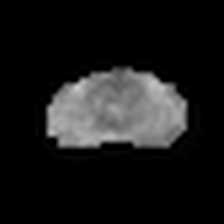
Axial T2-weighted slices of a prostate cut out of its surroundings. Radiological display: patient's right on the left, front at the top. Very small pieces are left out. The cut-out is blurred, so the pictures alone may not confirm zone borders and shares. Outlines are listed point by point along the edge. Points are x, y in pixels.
Picture 1. Position of the central gland: outline 114,67 130,67 154,85 160,112 153,120 140,126 91,124 80,108 80,95 92,73.
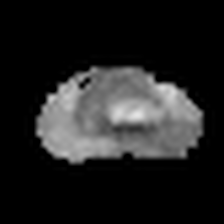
Picture 2. The central gland is at outline 103,66 153,72 177,96 177,118 149,138 92,137 79,124 78,94.
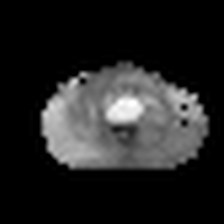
Picture 3. Position of the central gland: outline 124,60 158,72 182,96 187,119 163,148 116,154 81,136 68,119 73,86.
Summary: The gland's cross-section is largest on picture 3. The central gland accounts for about 50% of the outlined gland volume. About 50% of the outlined gland is peripheral zone.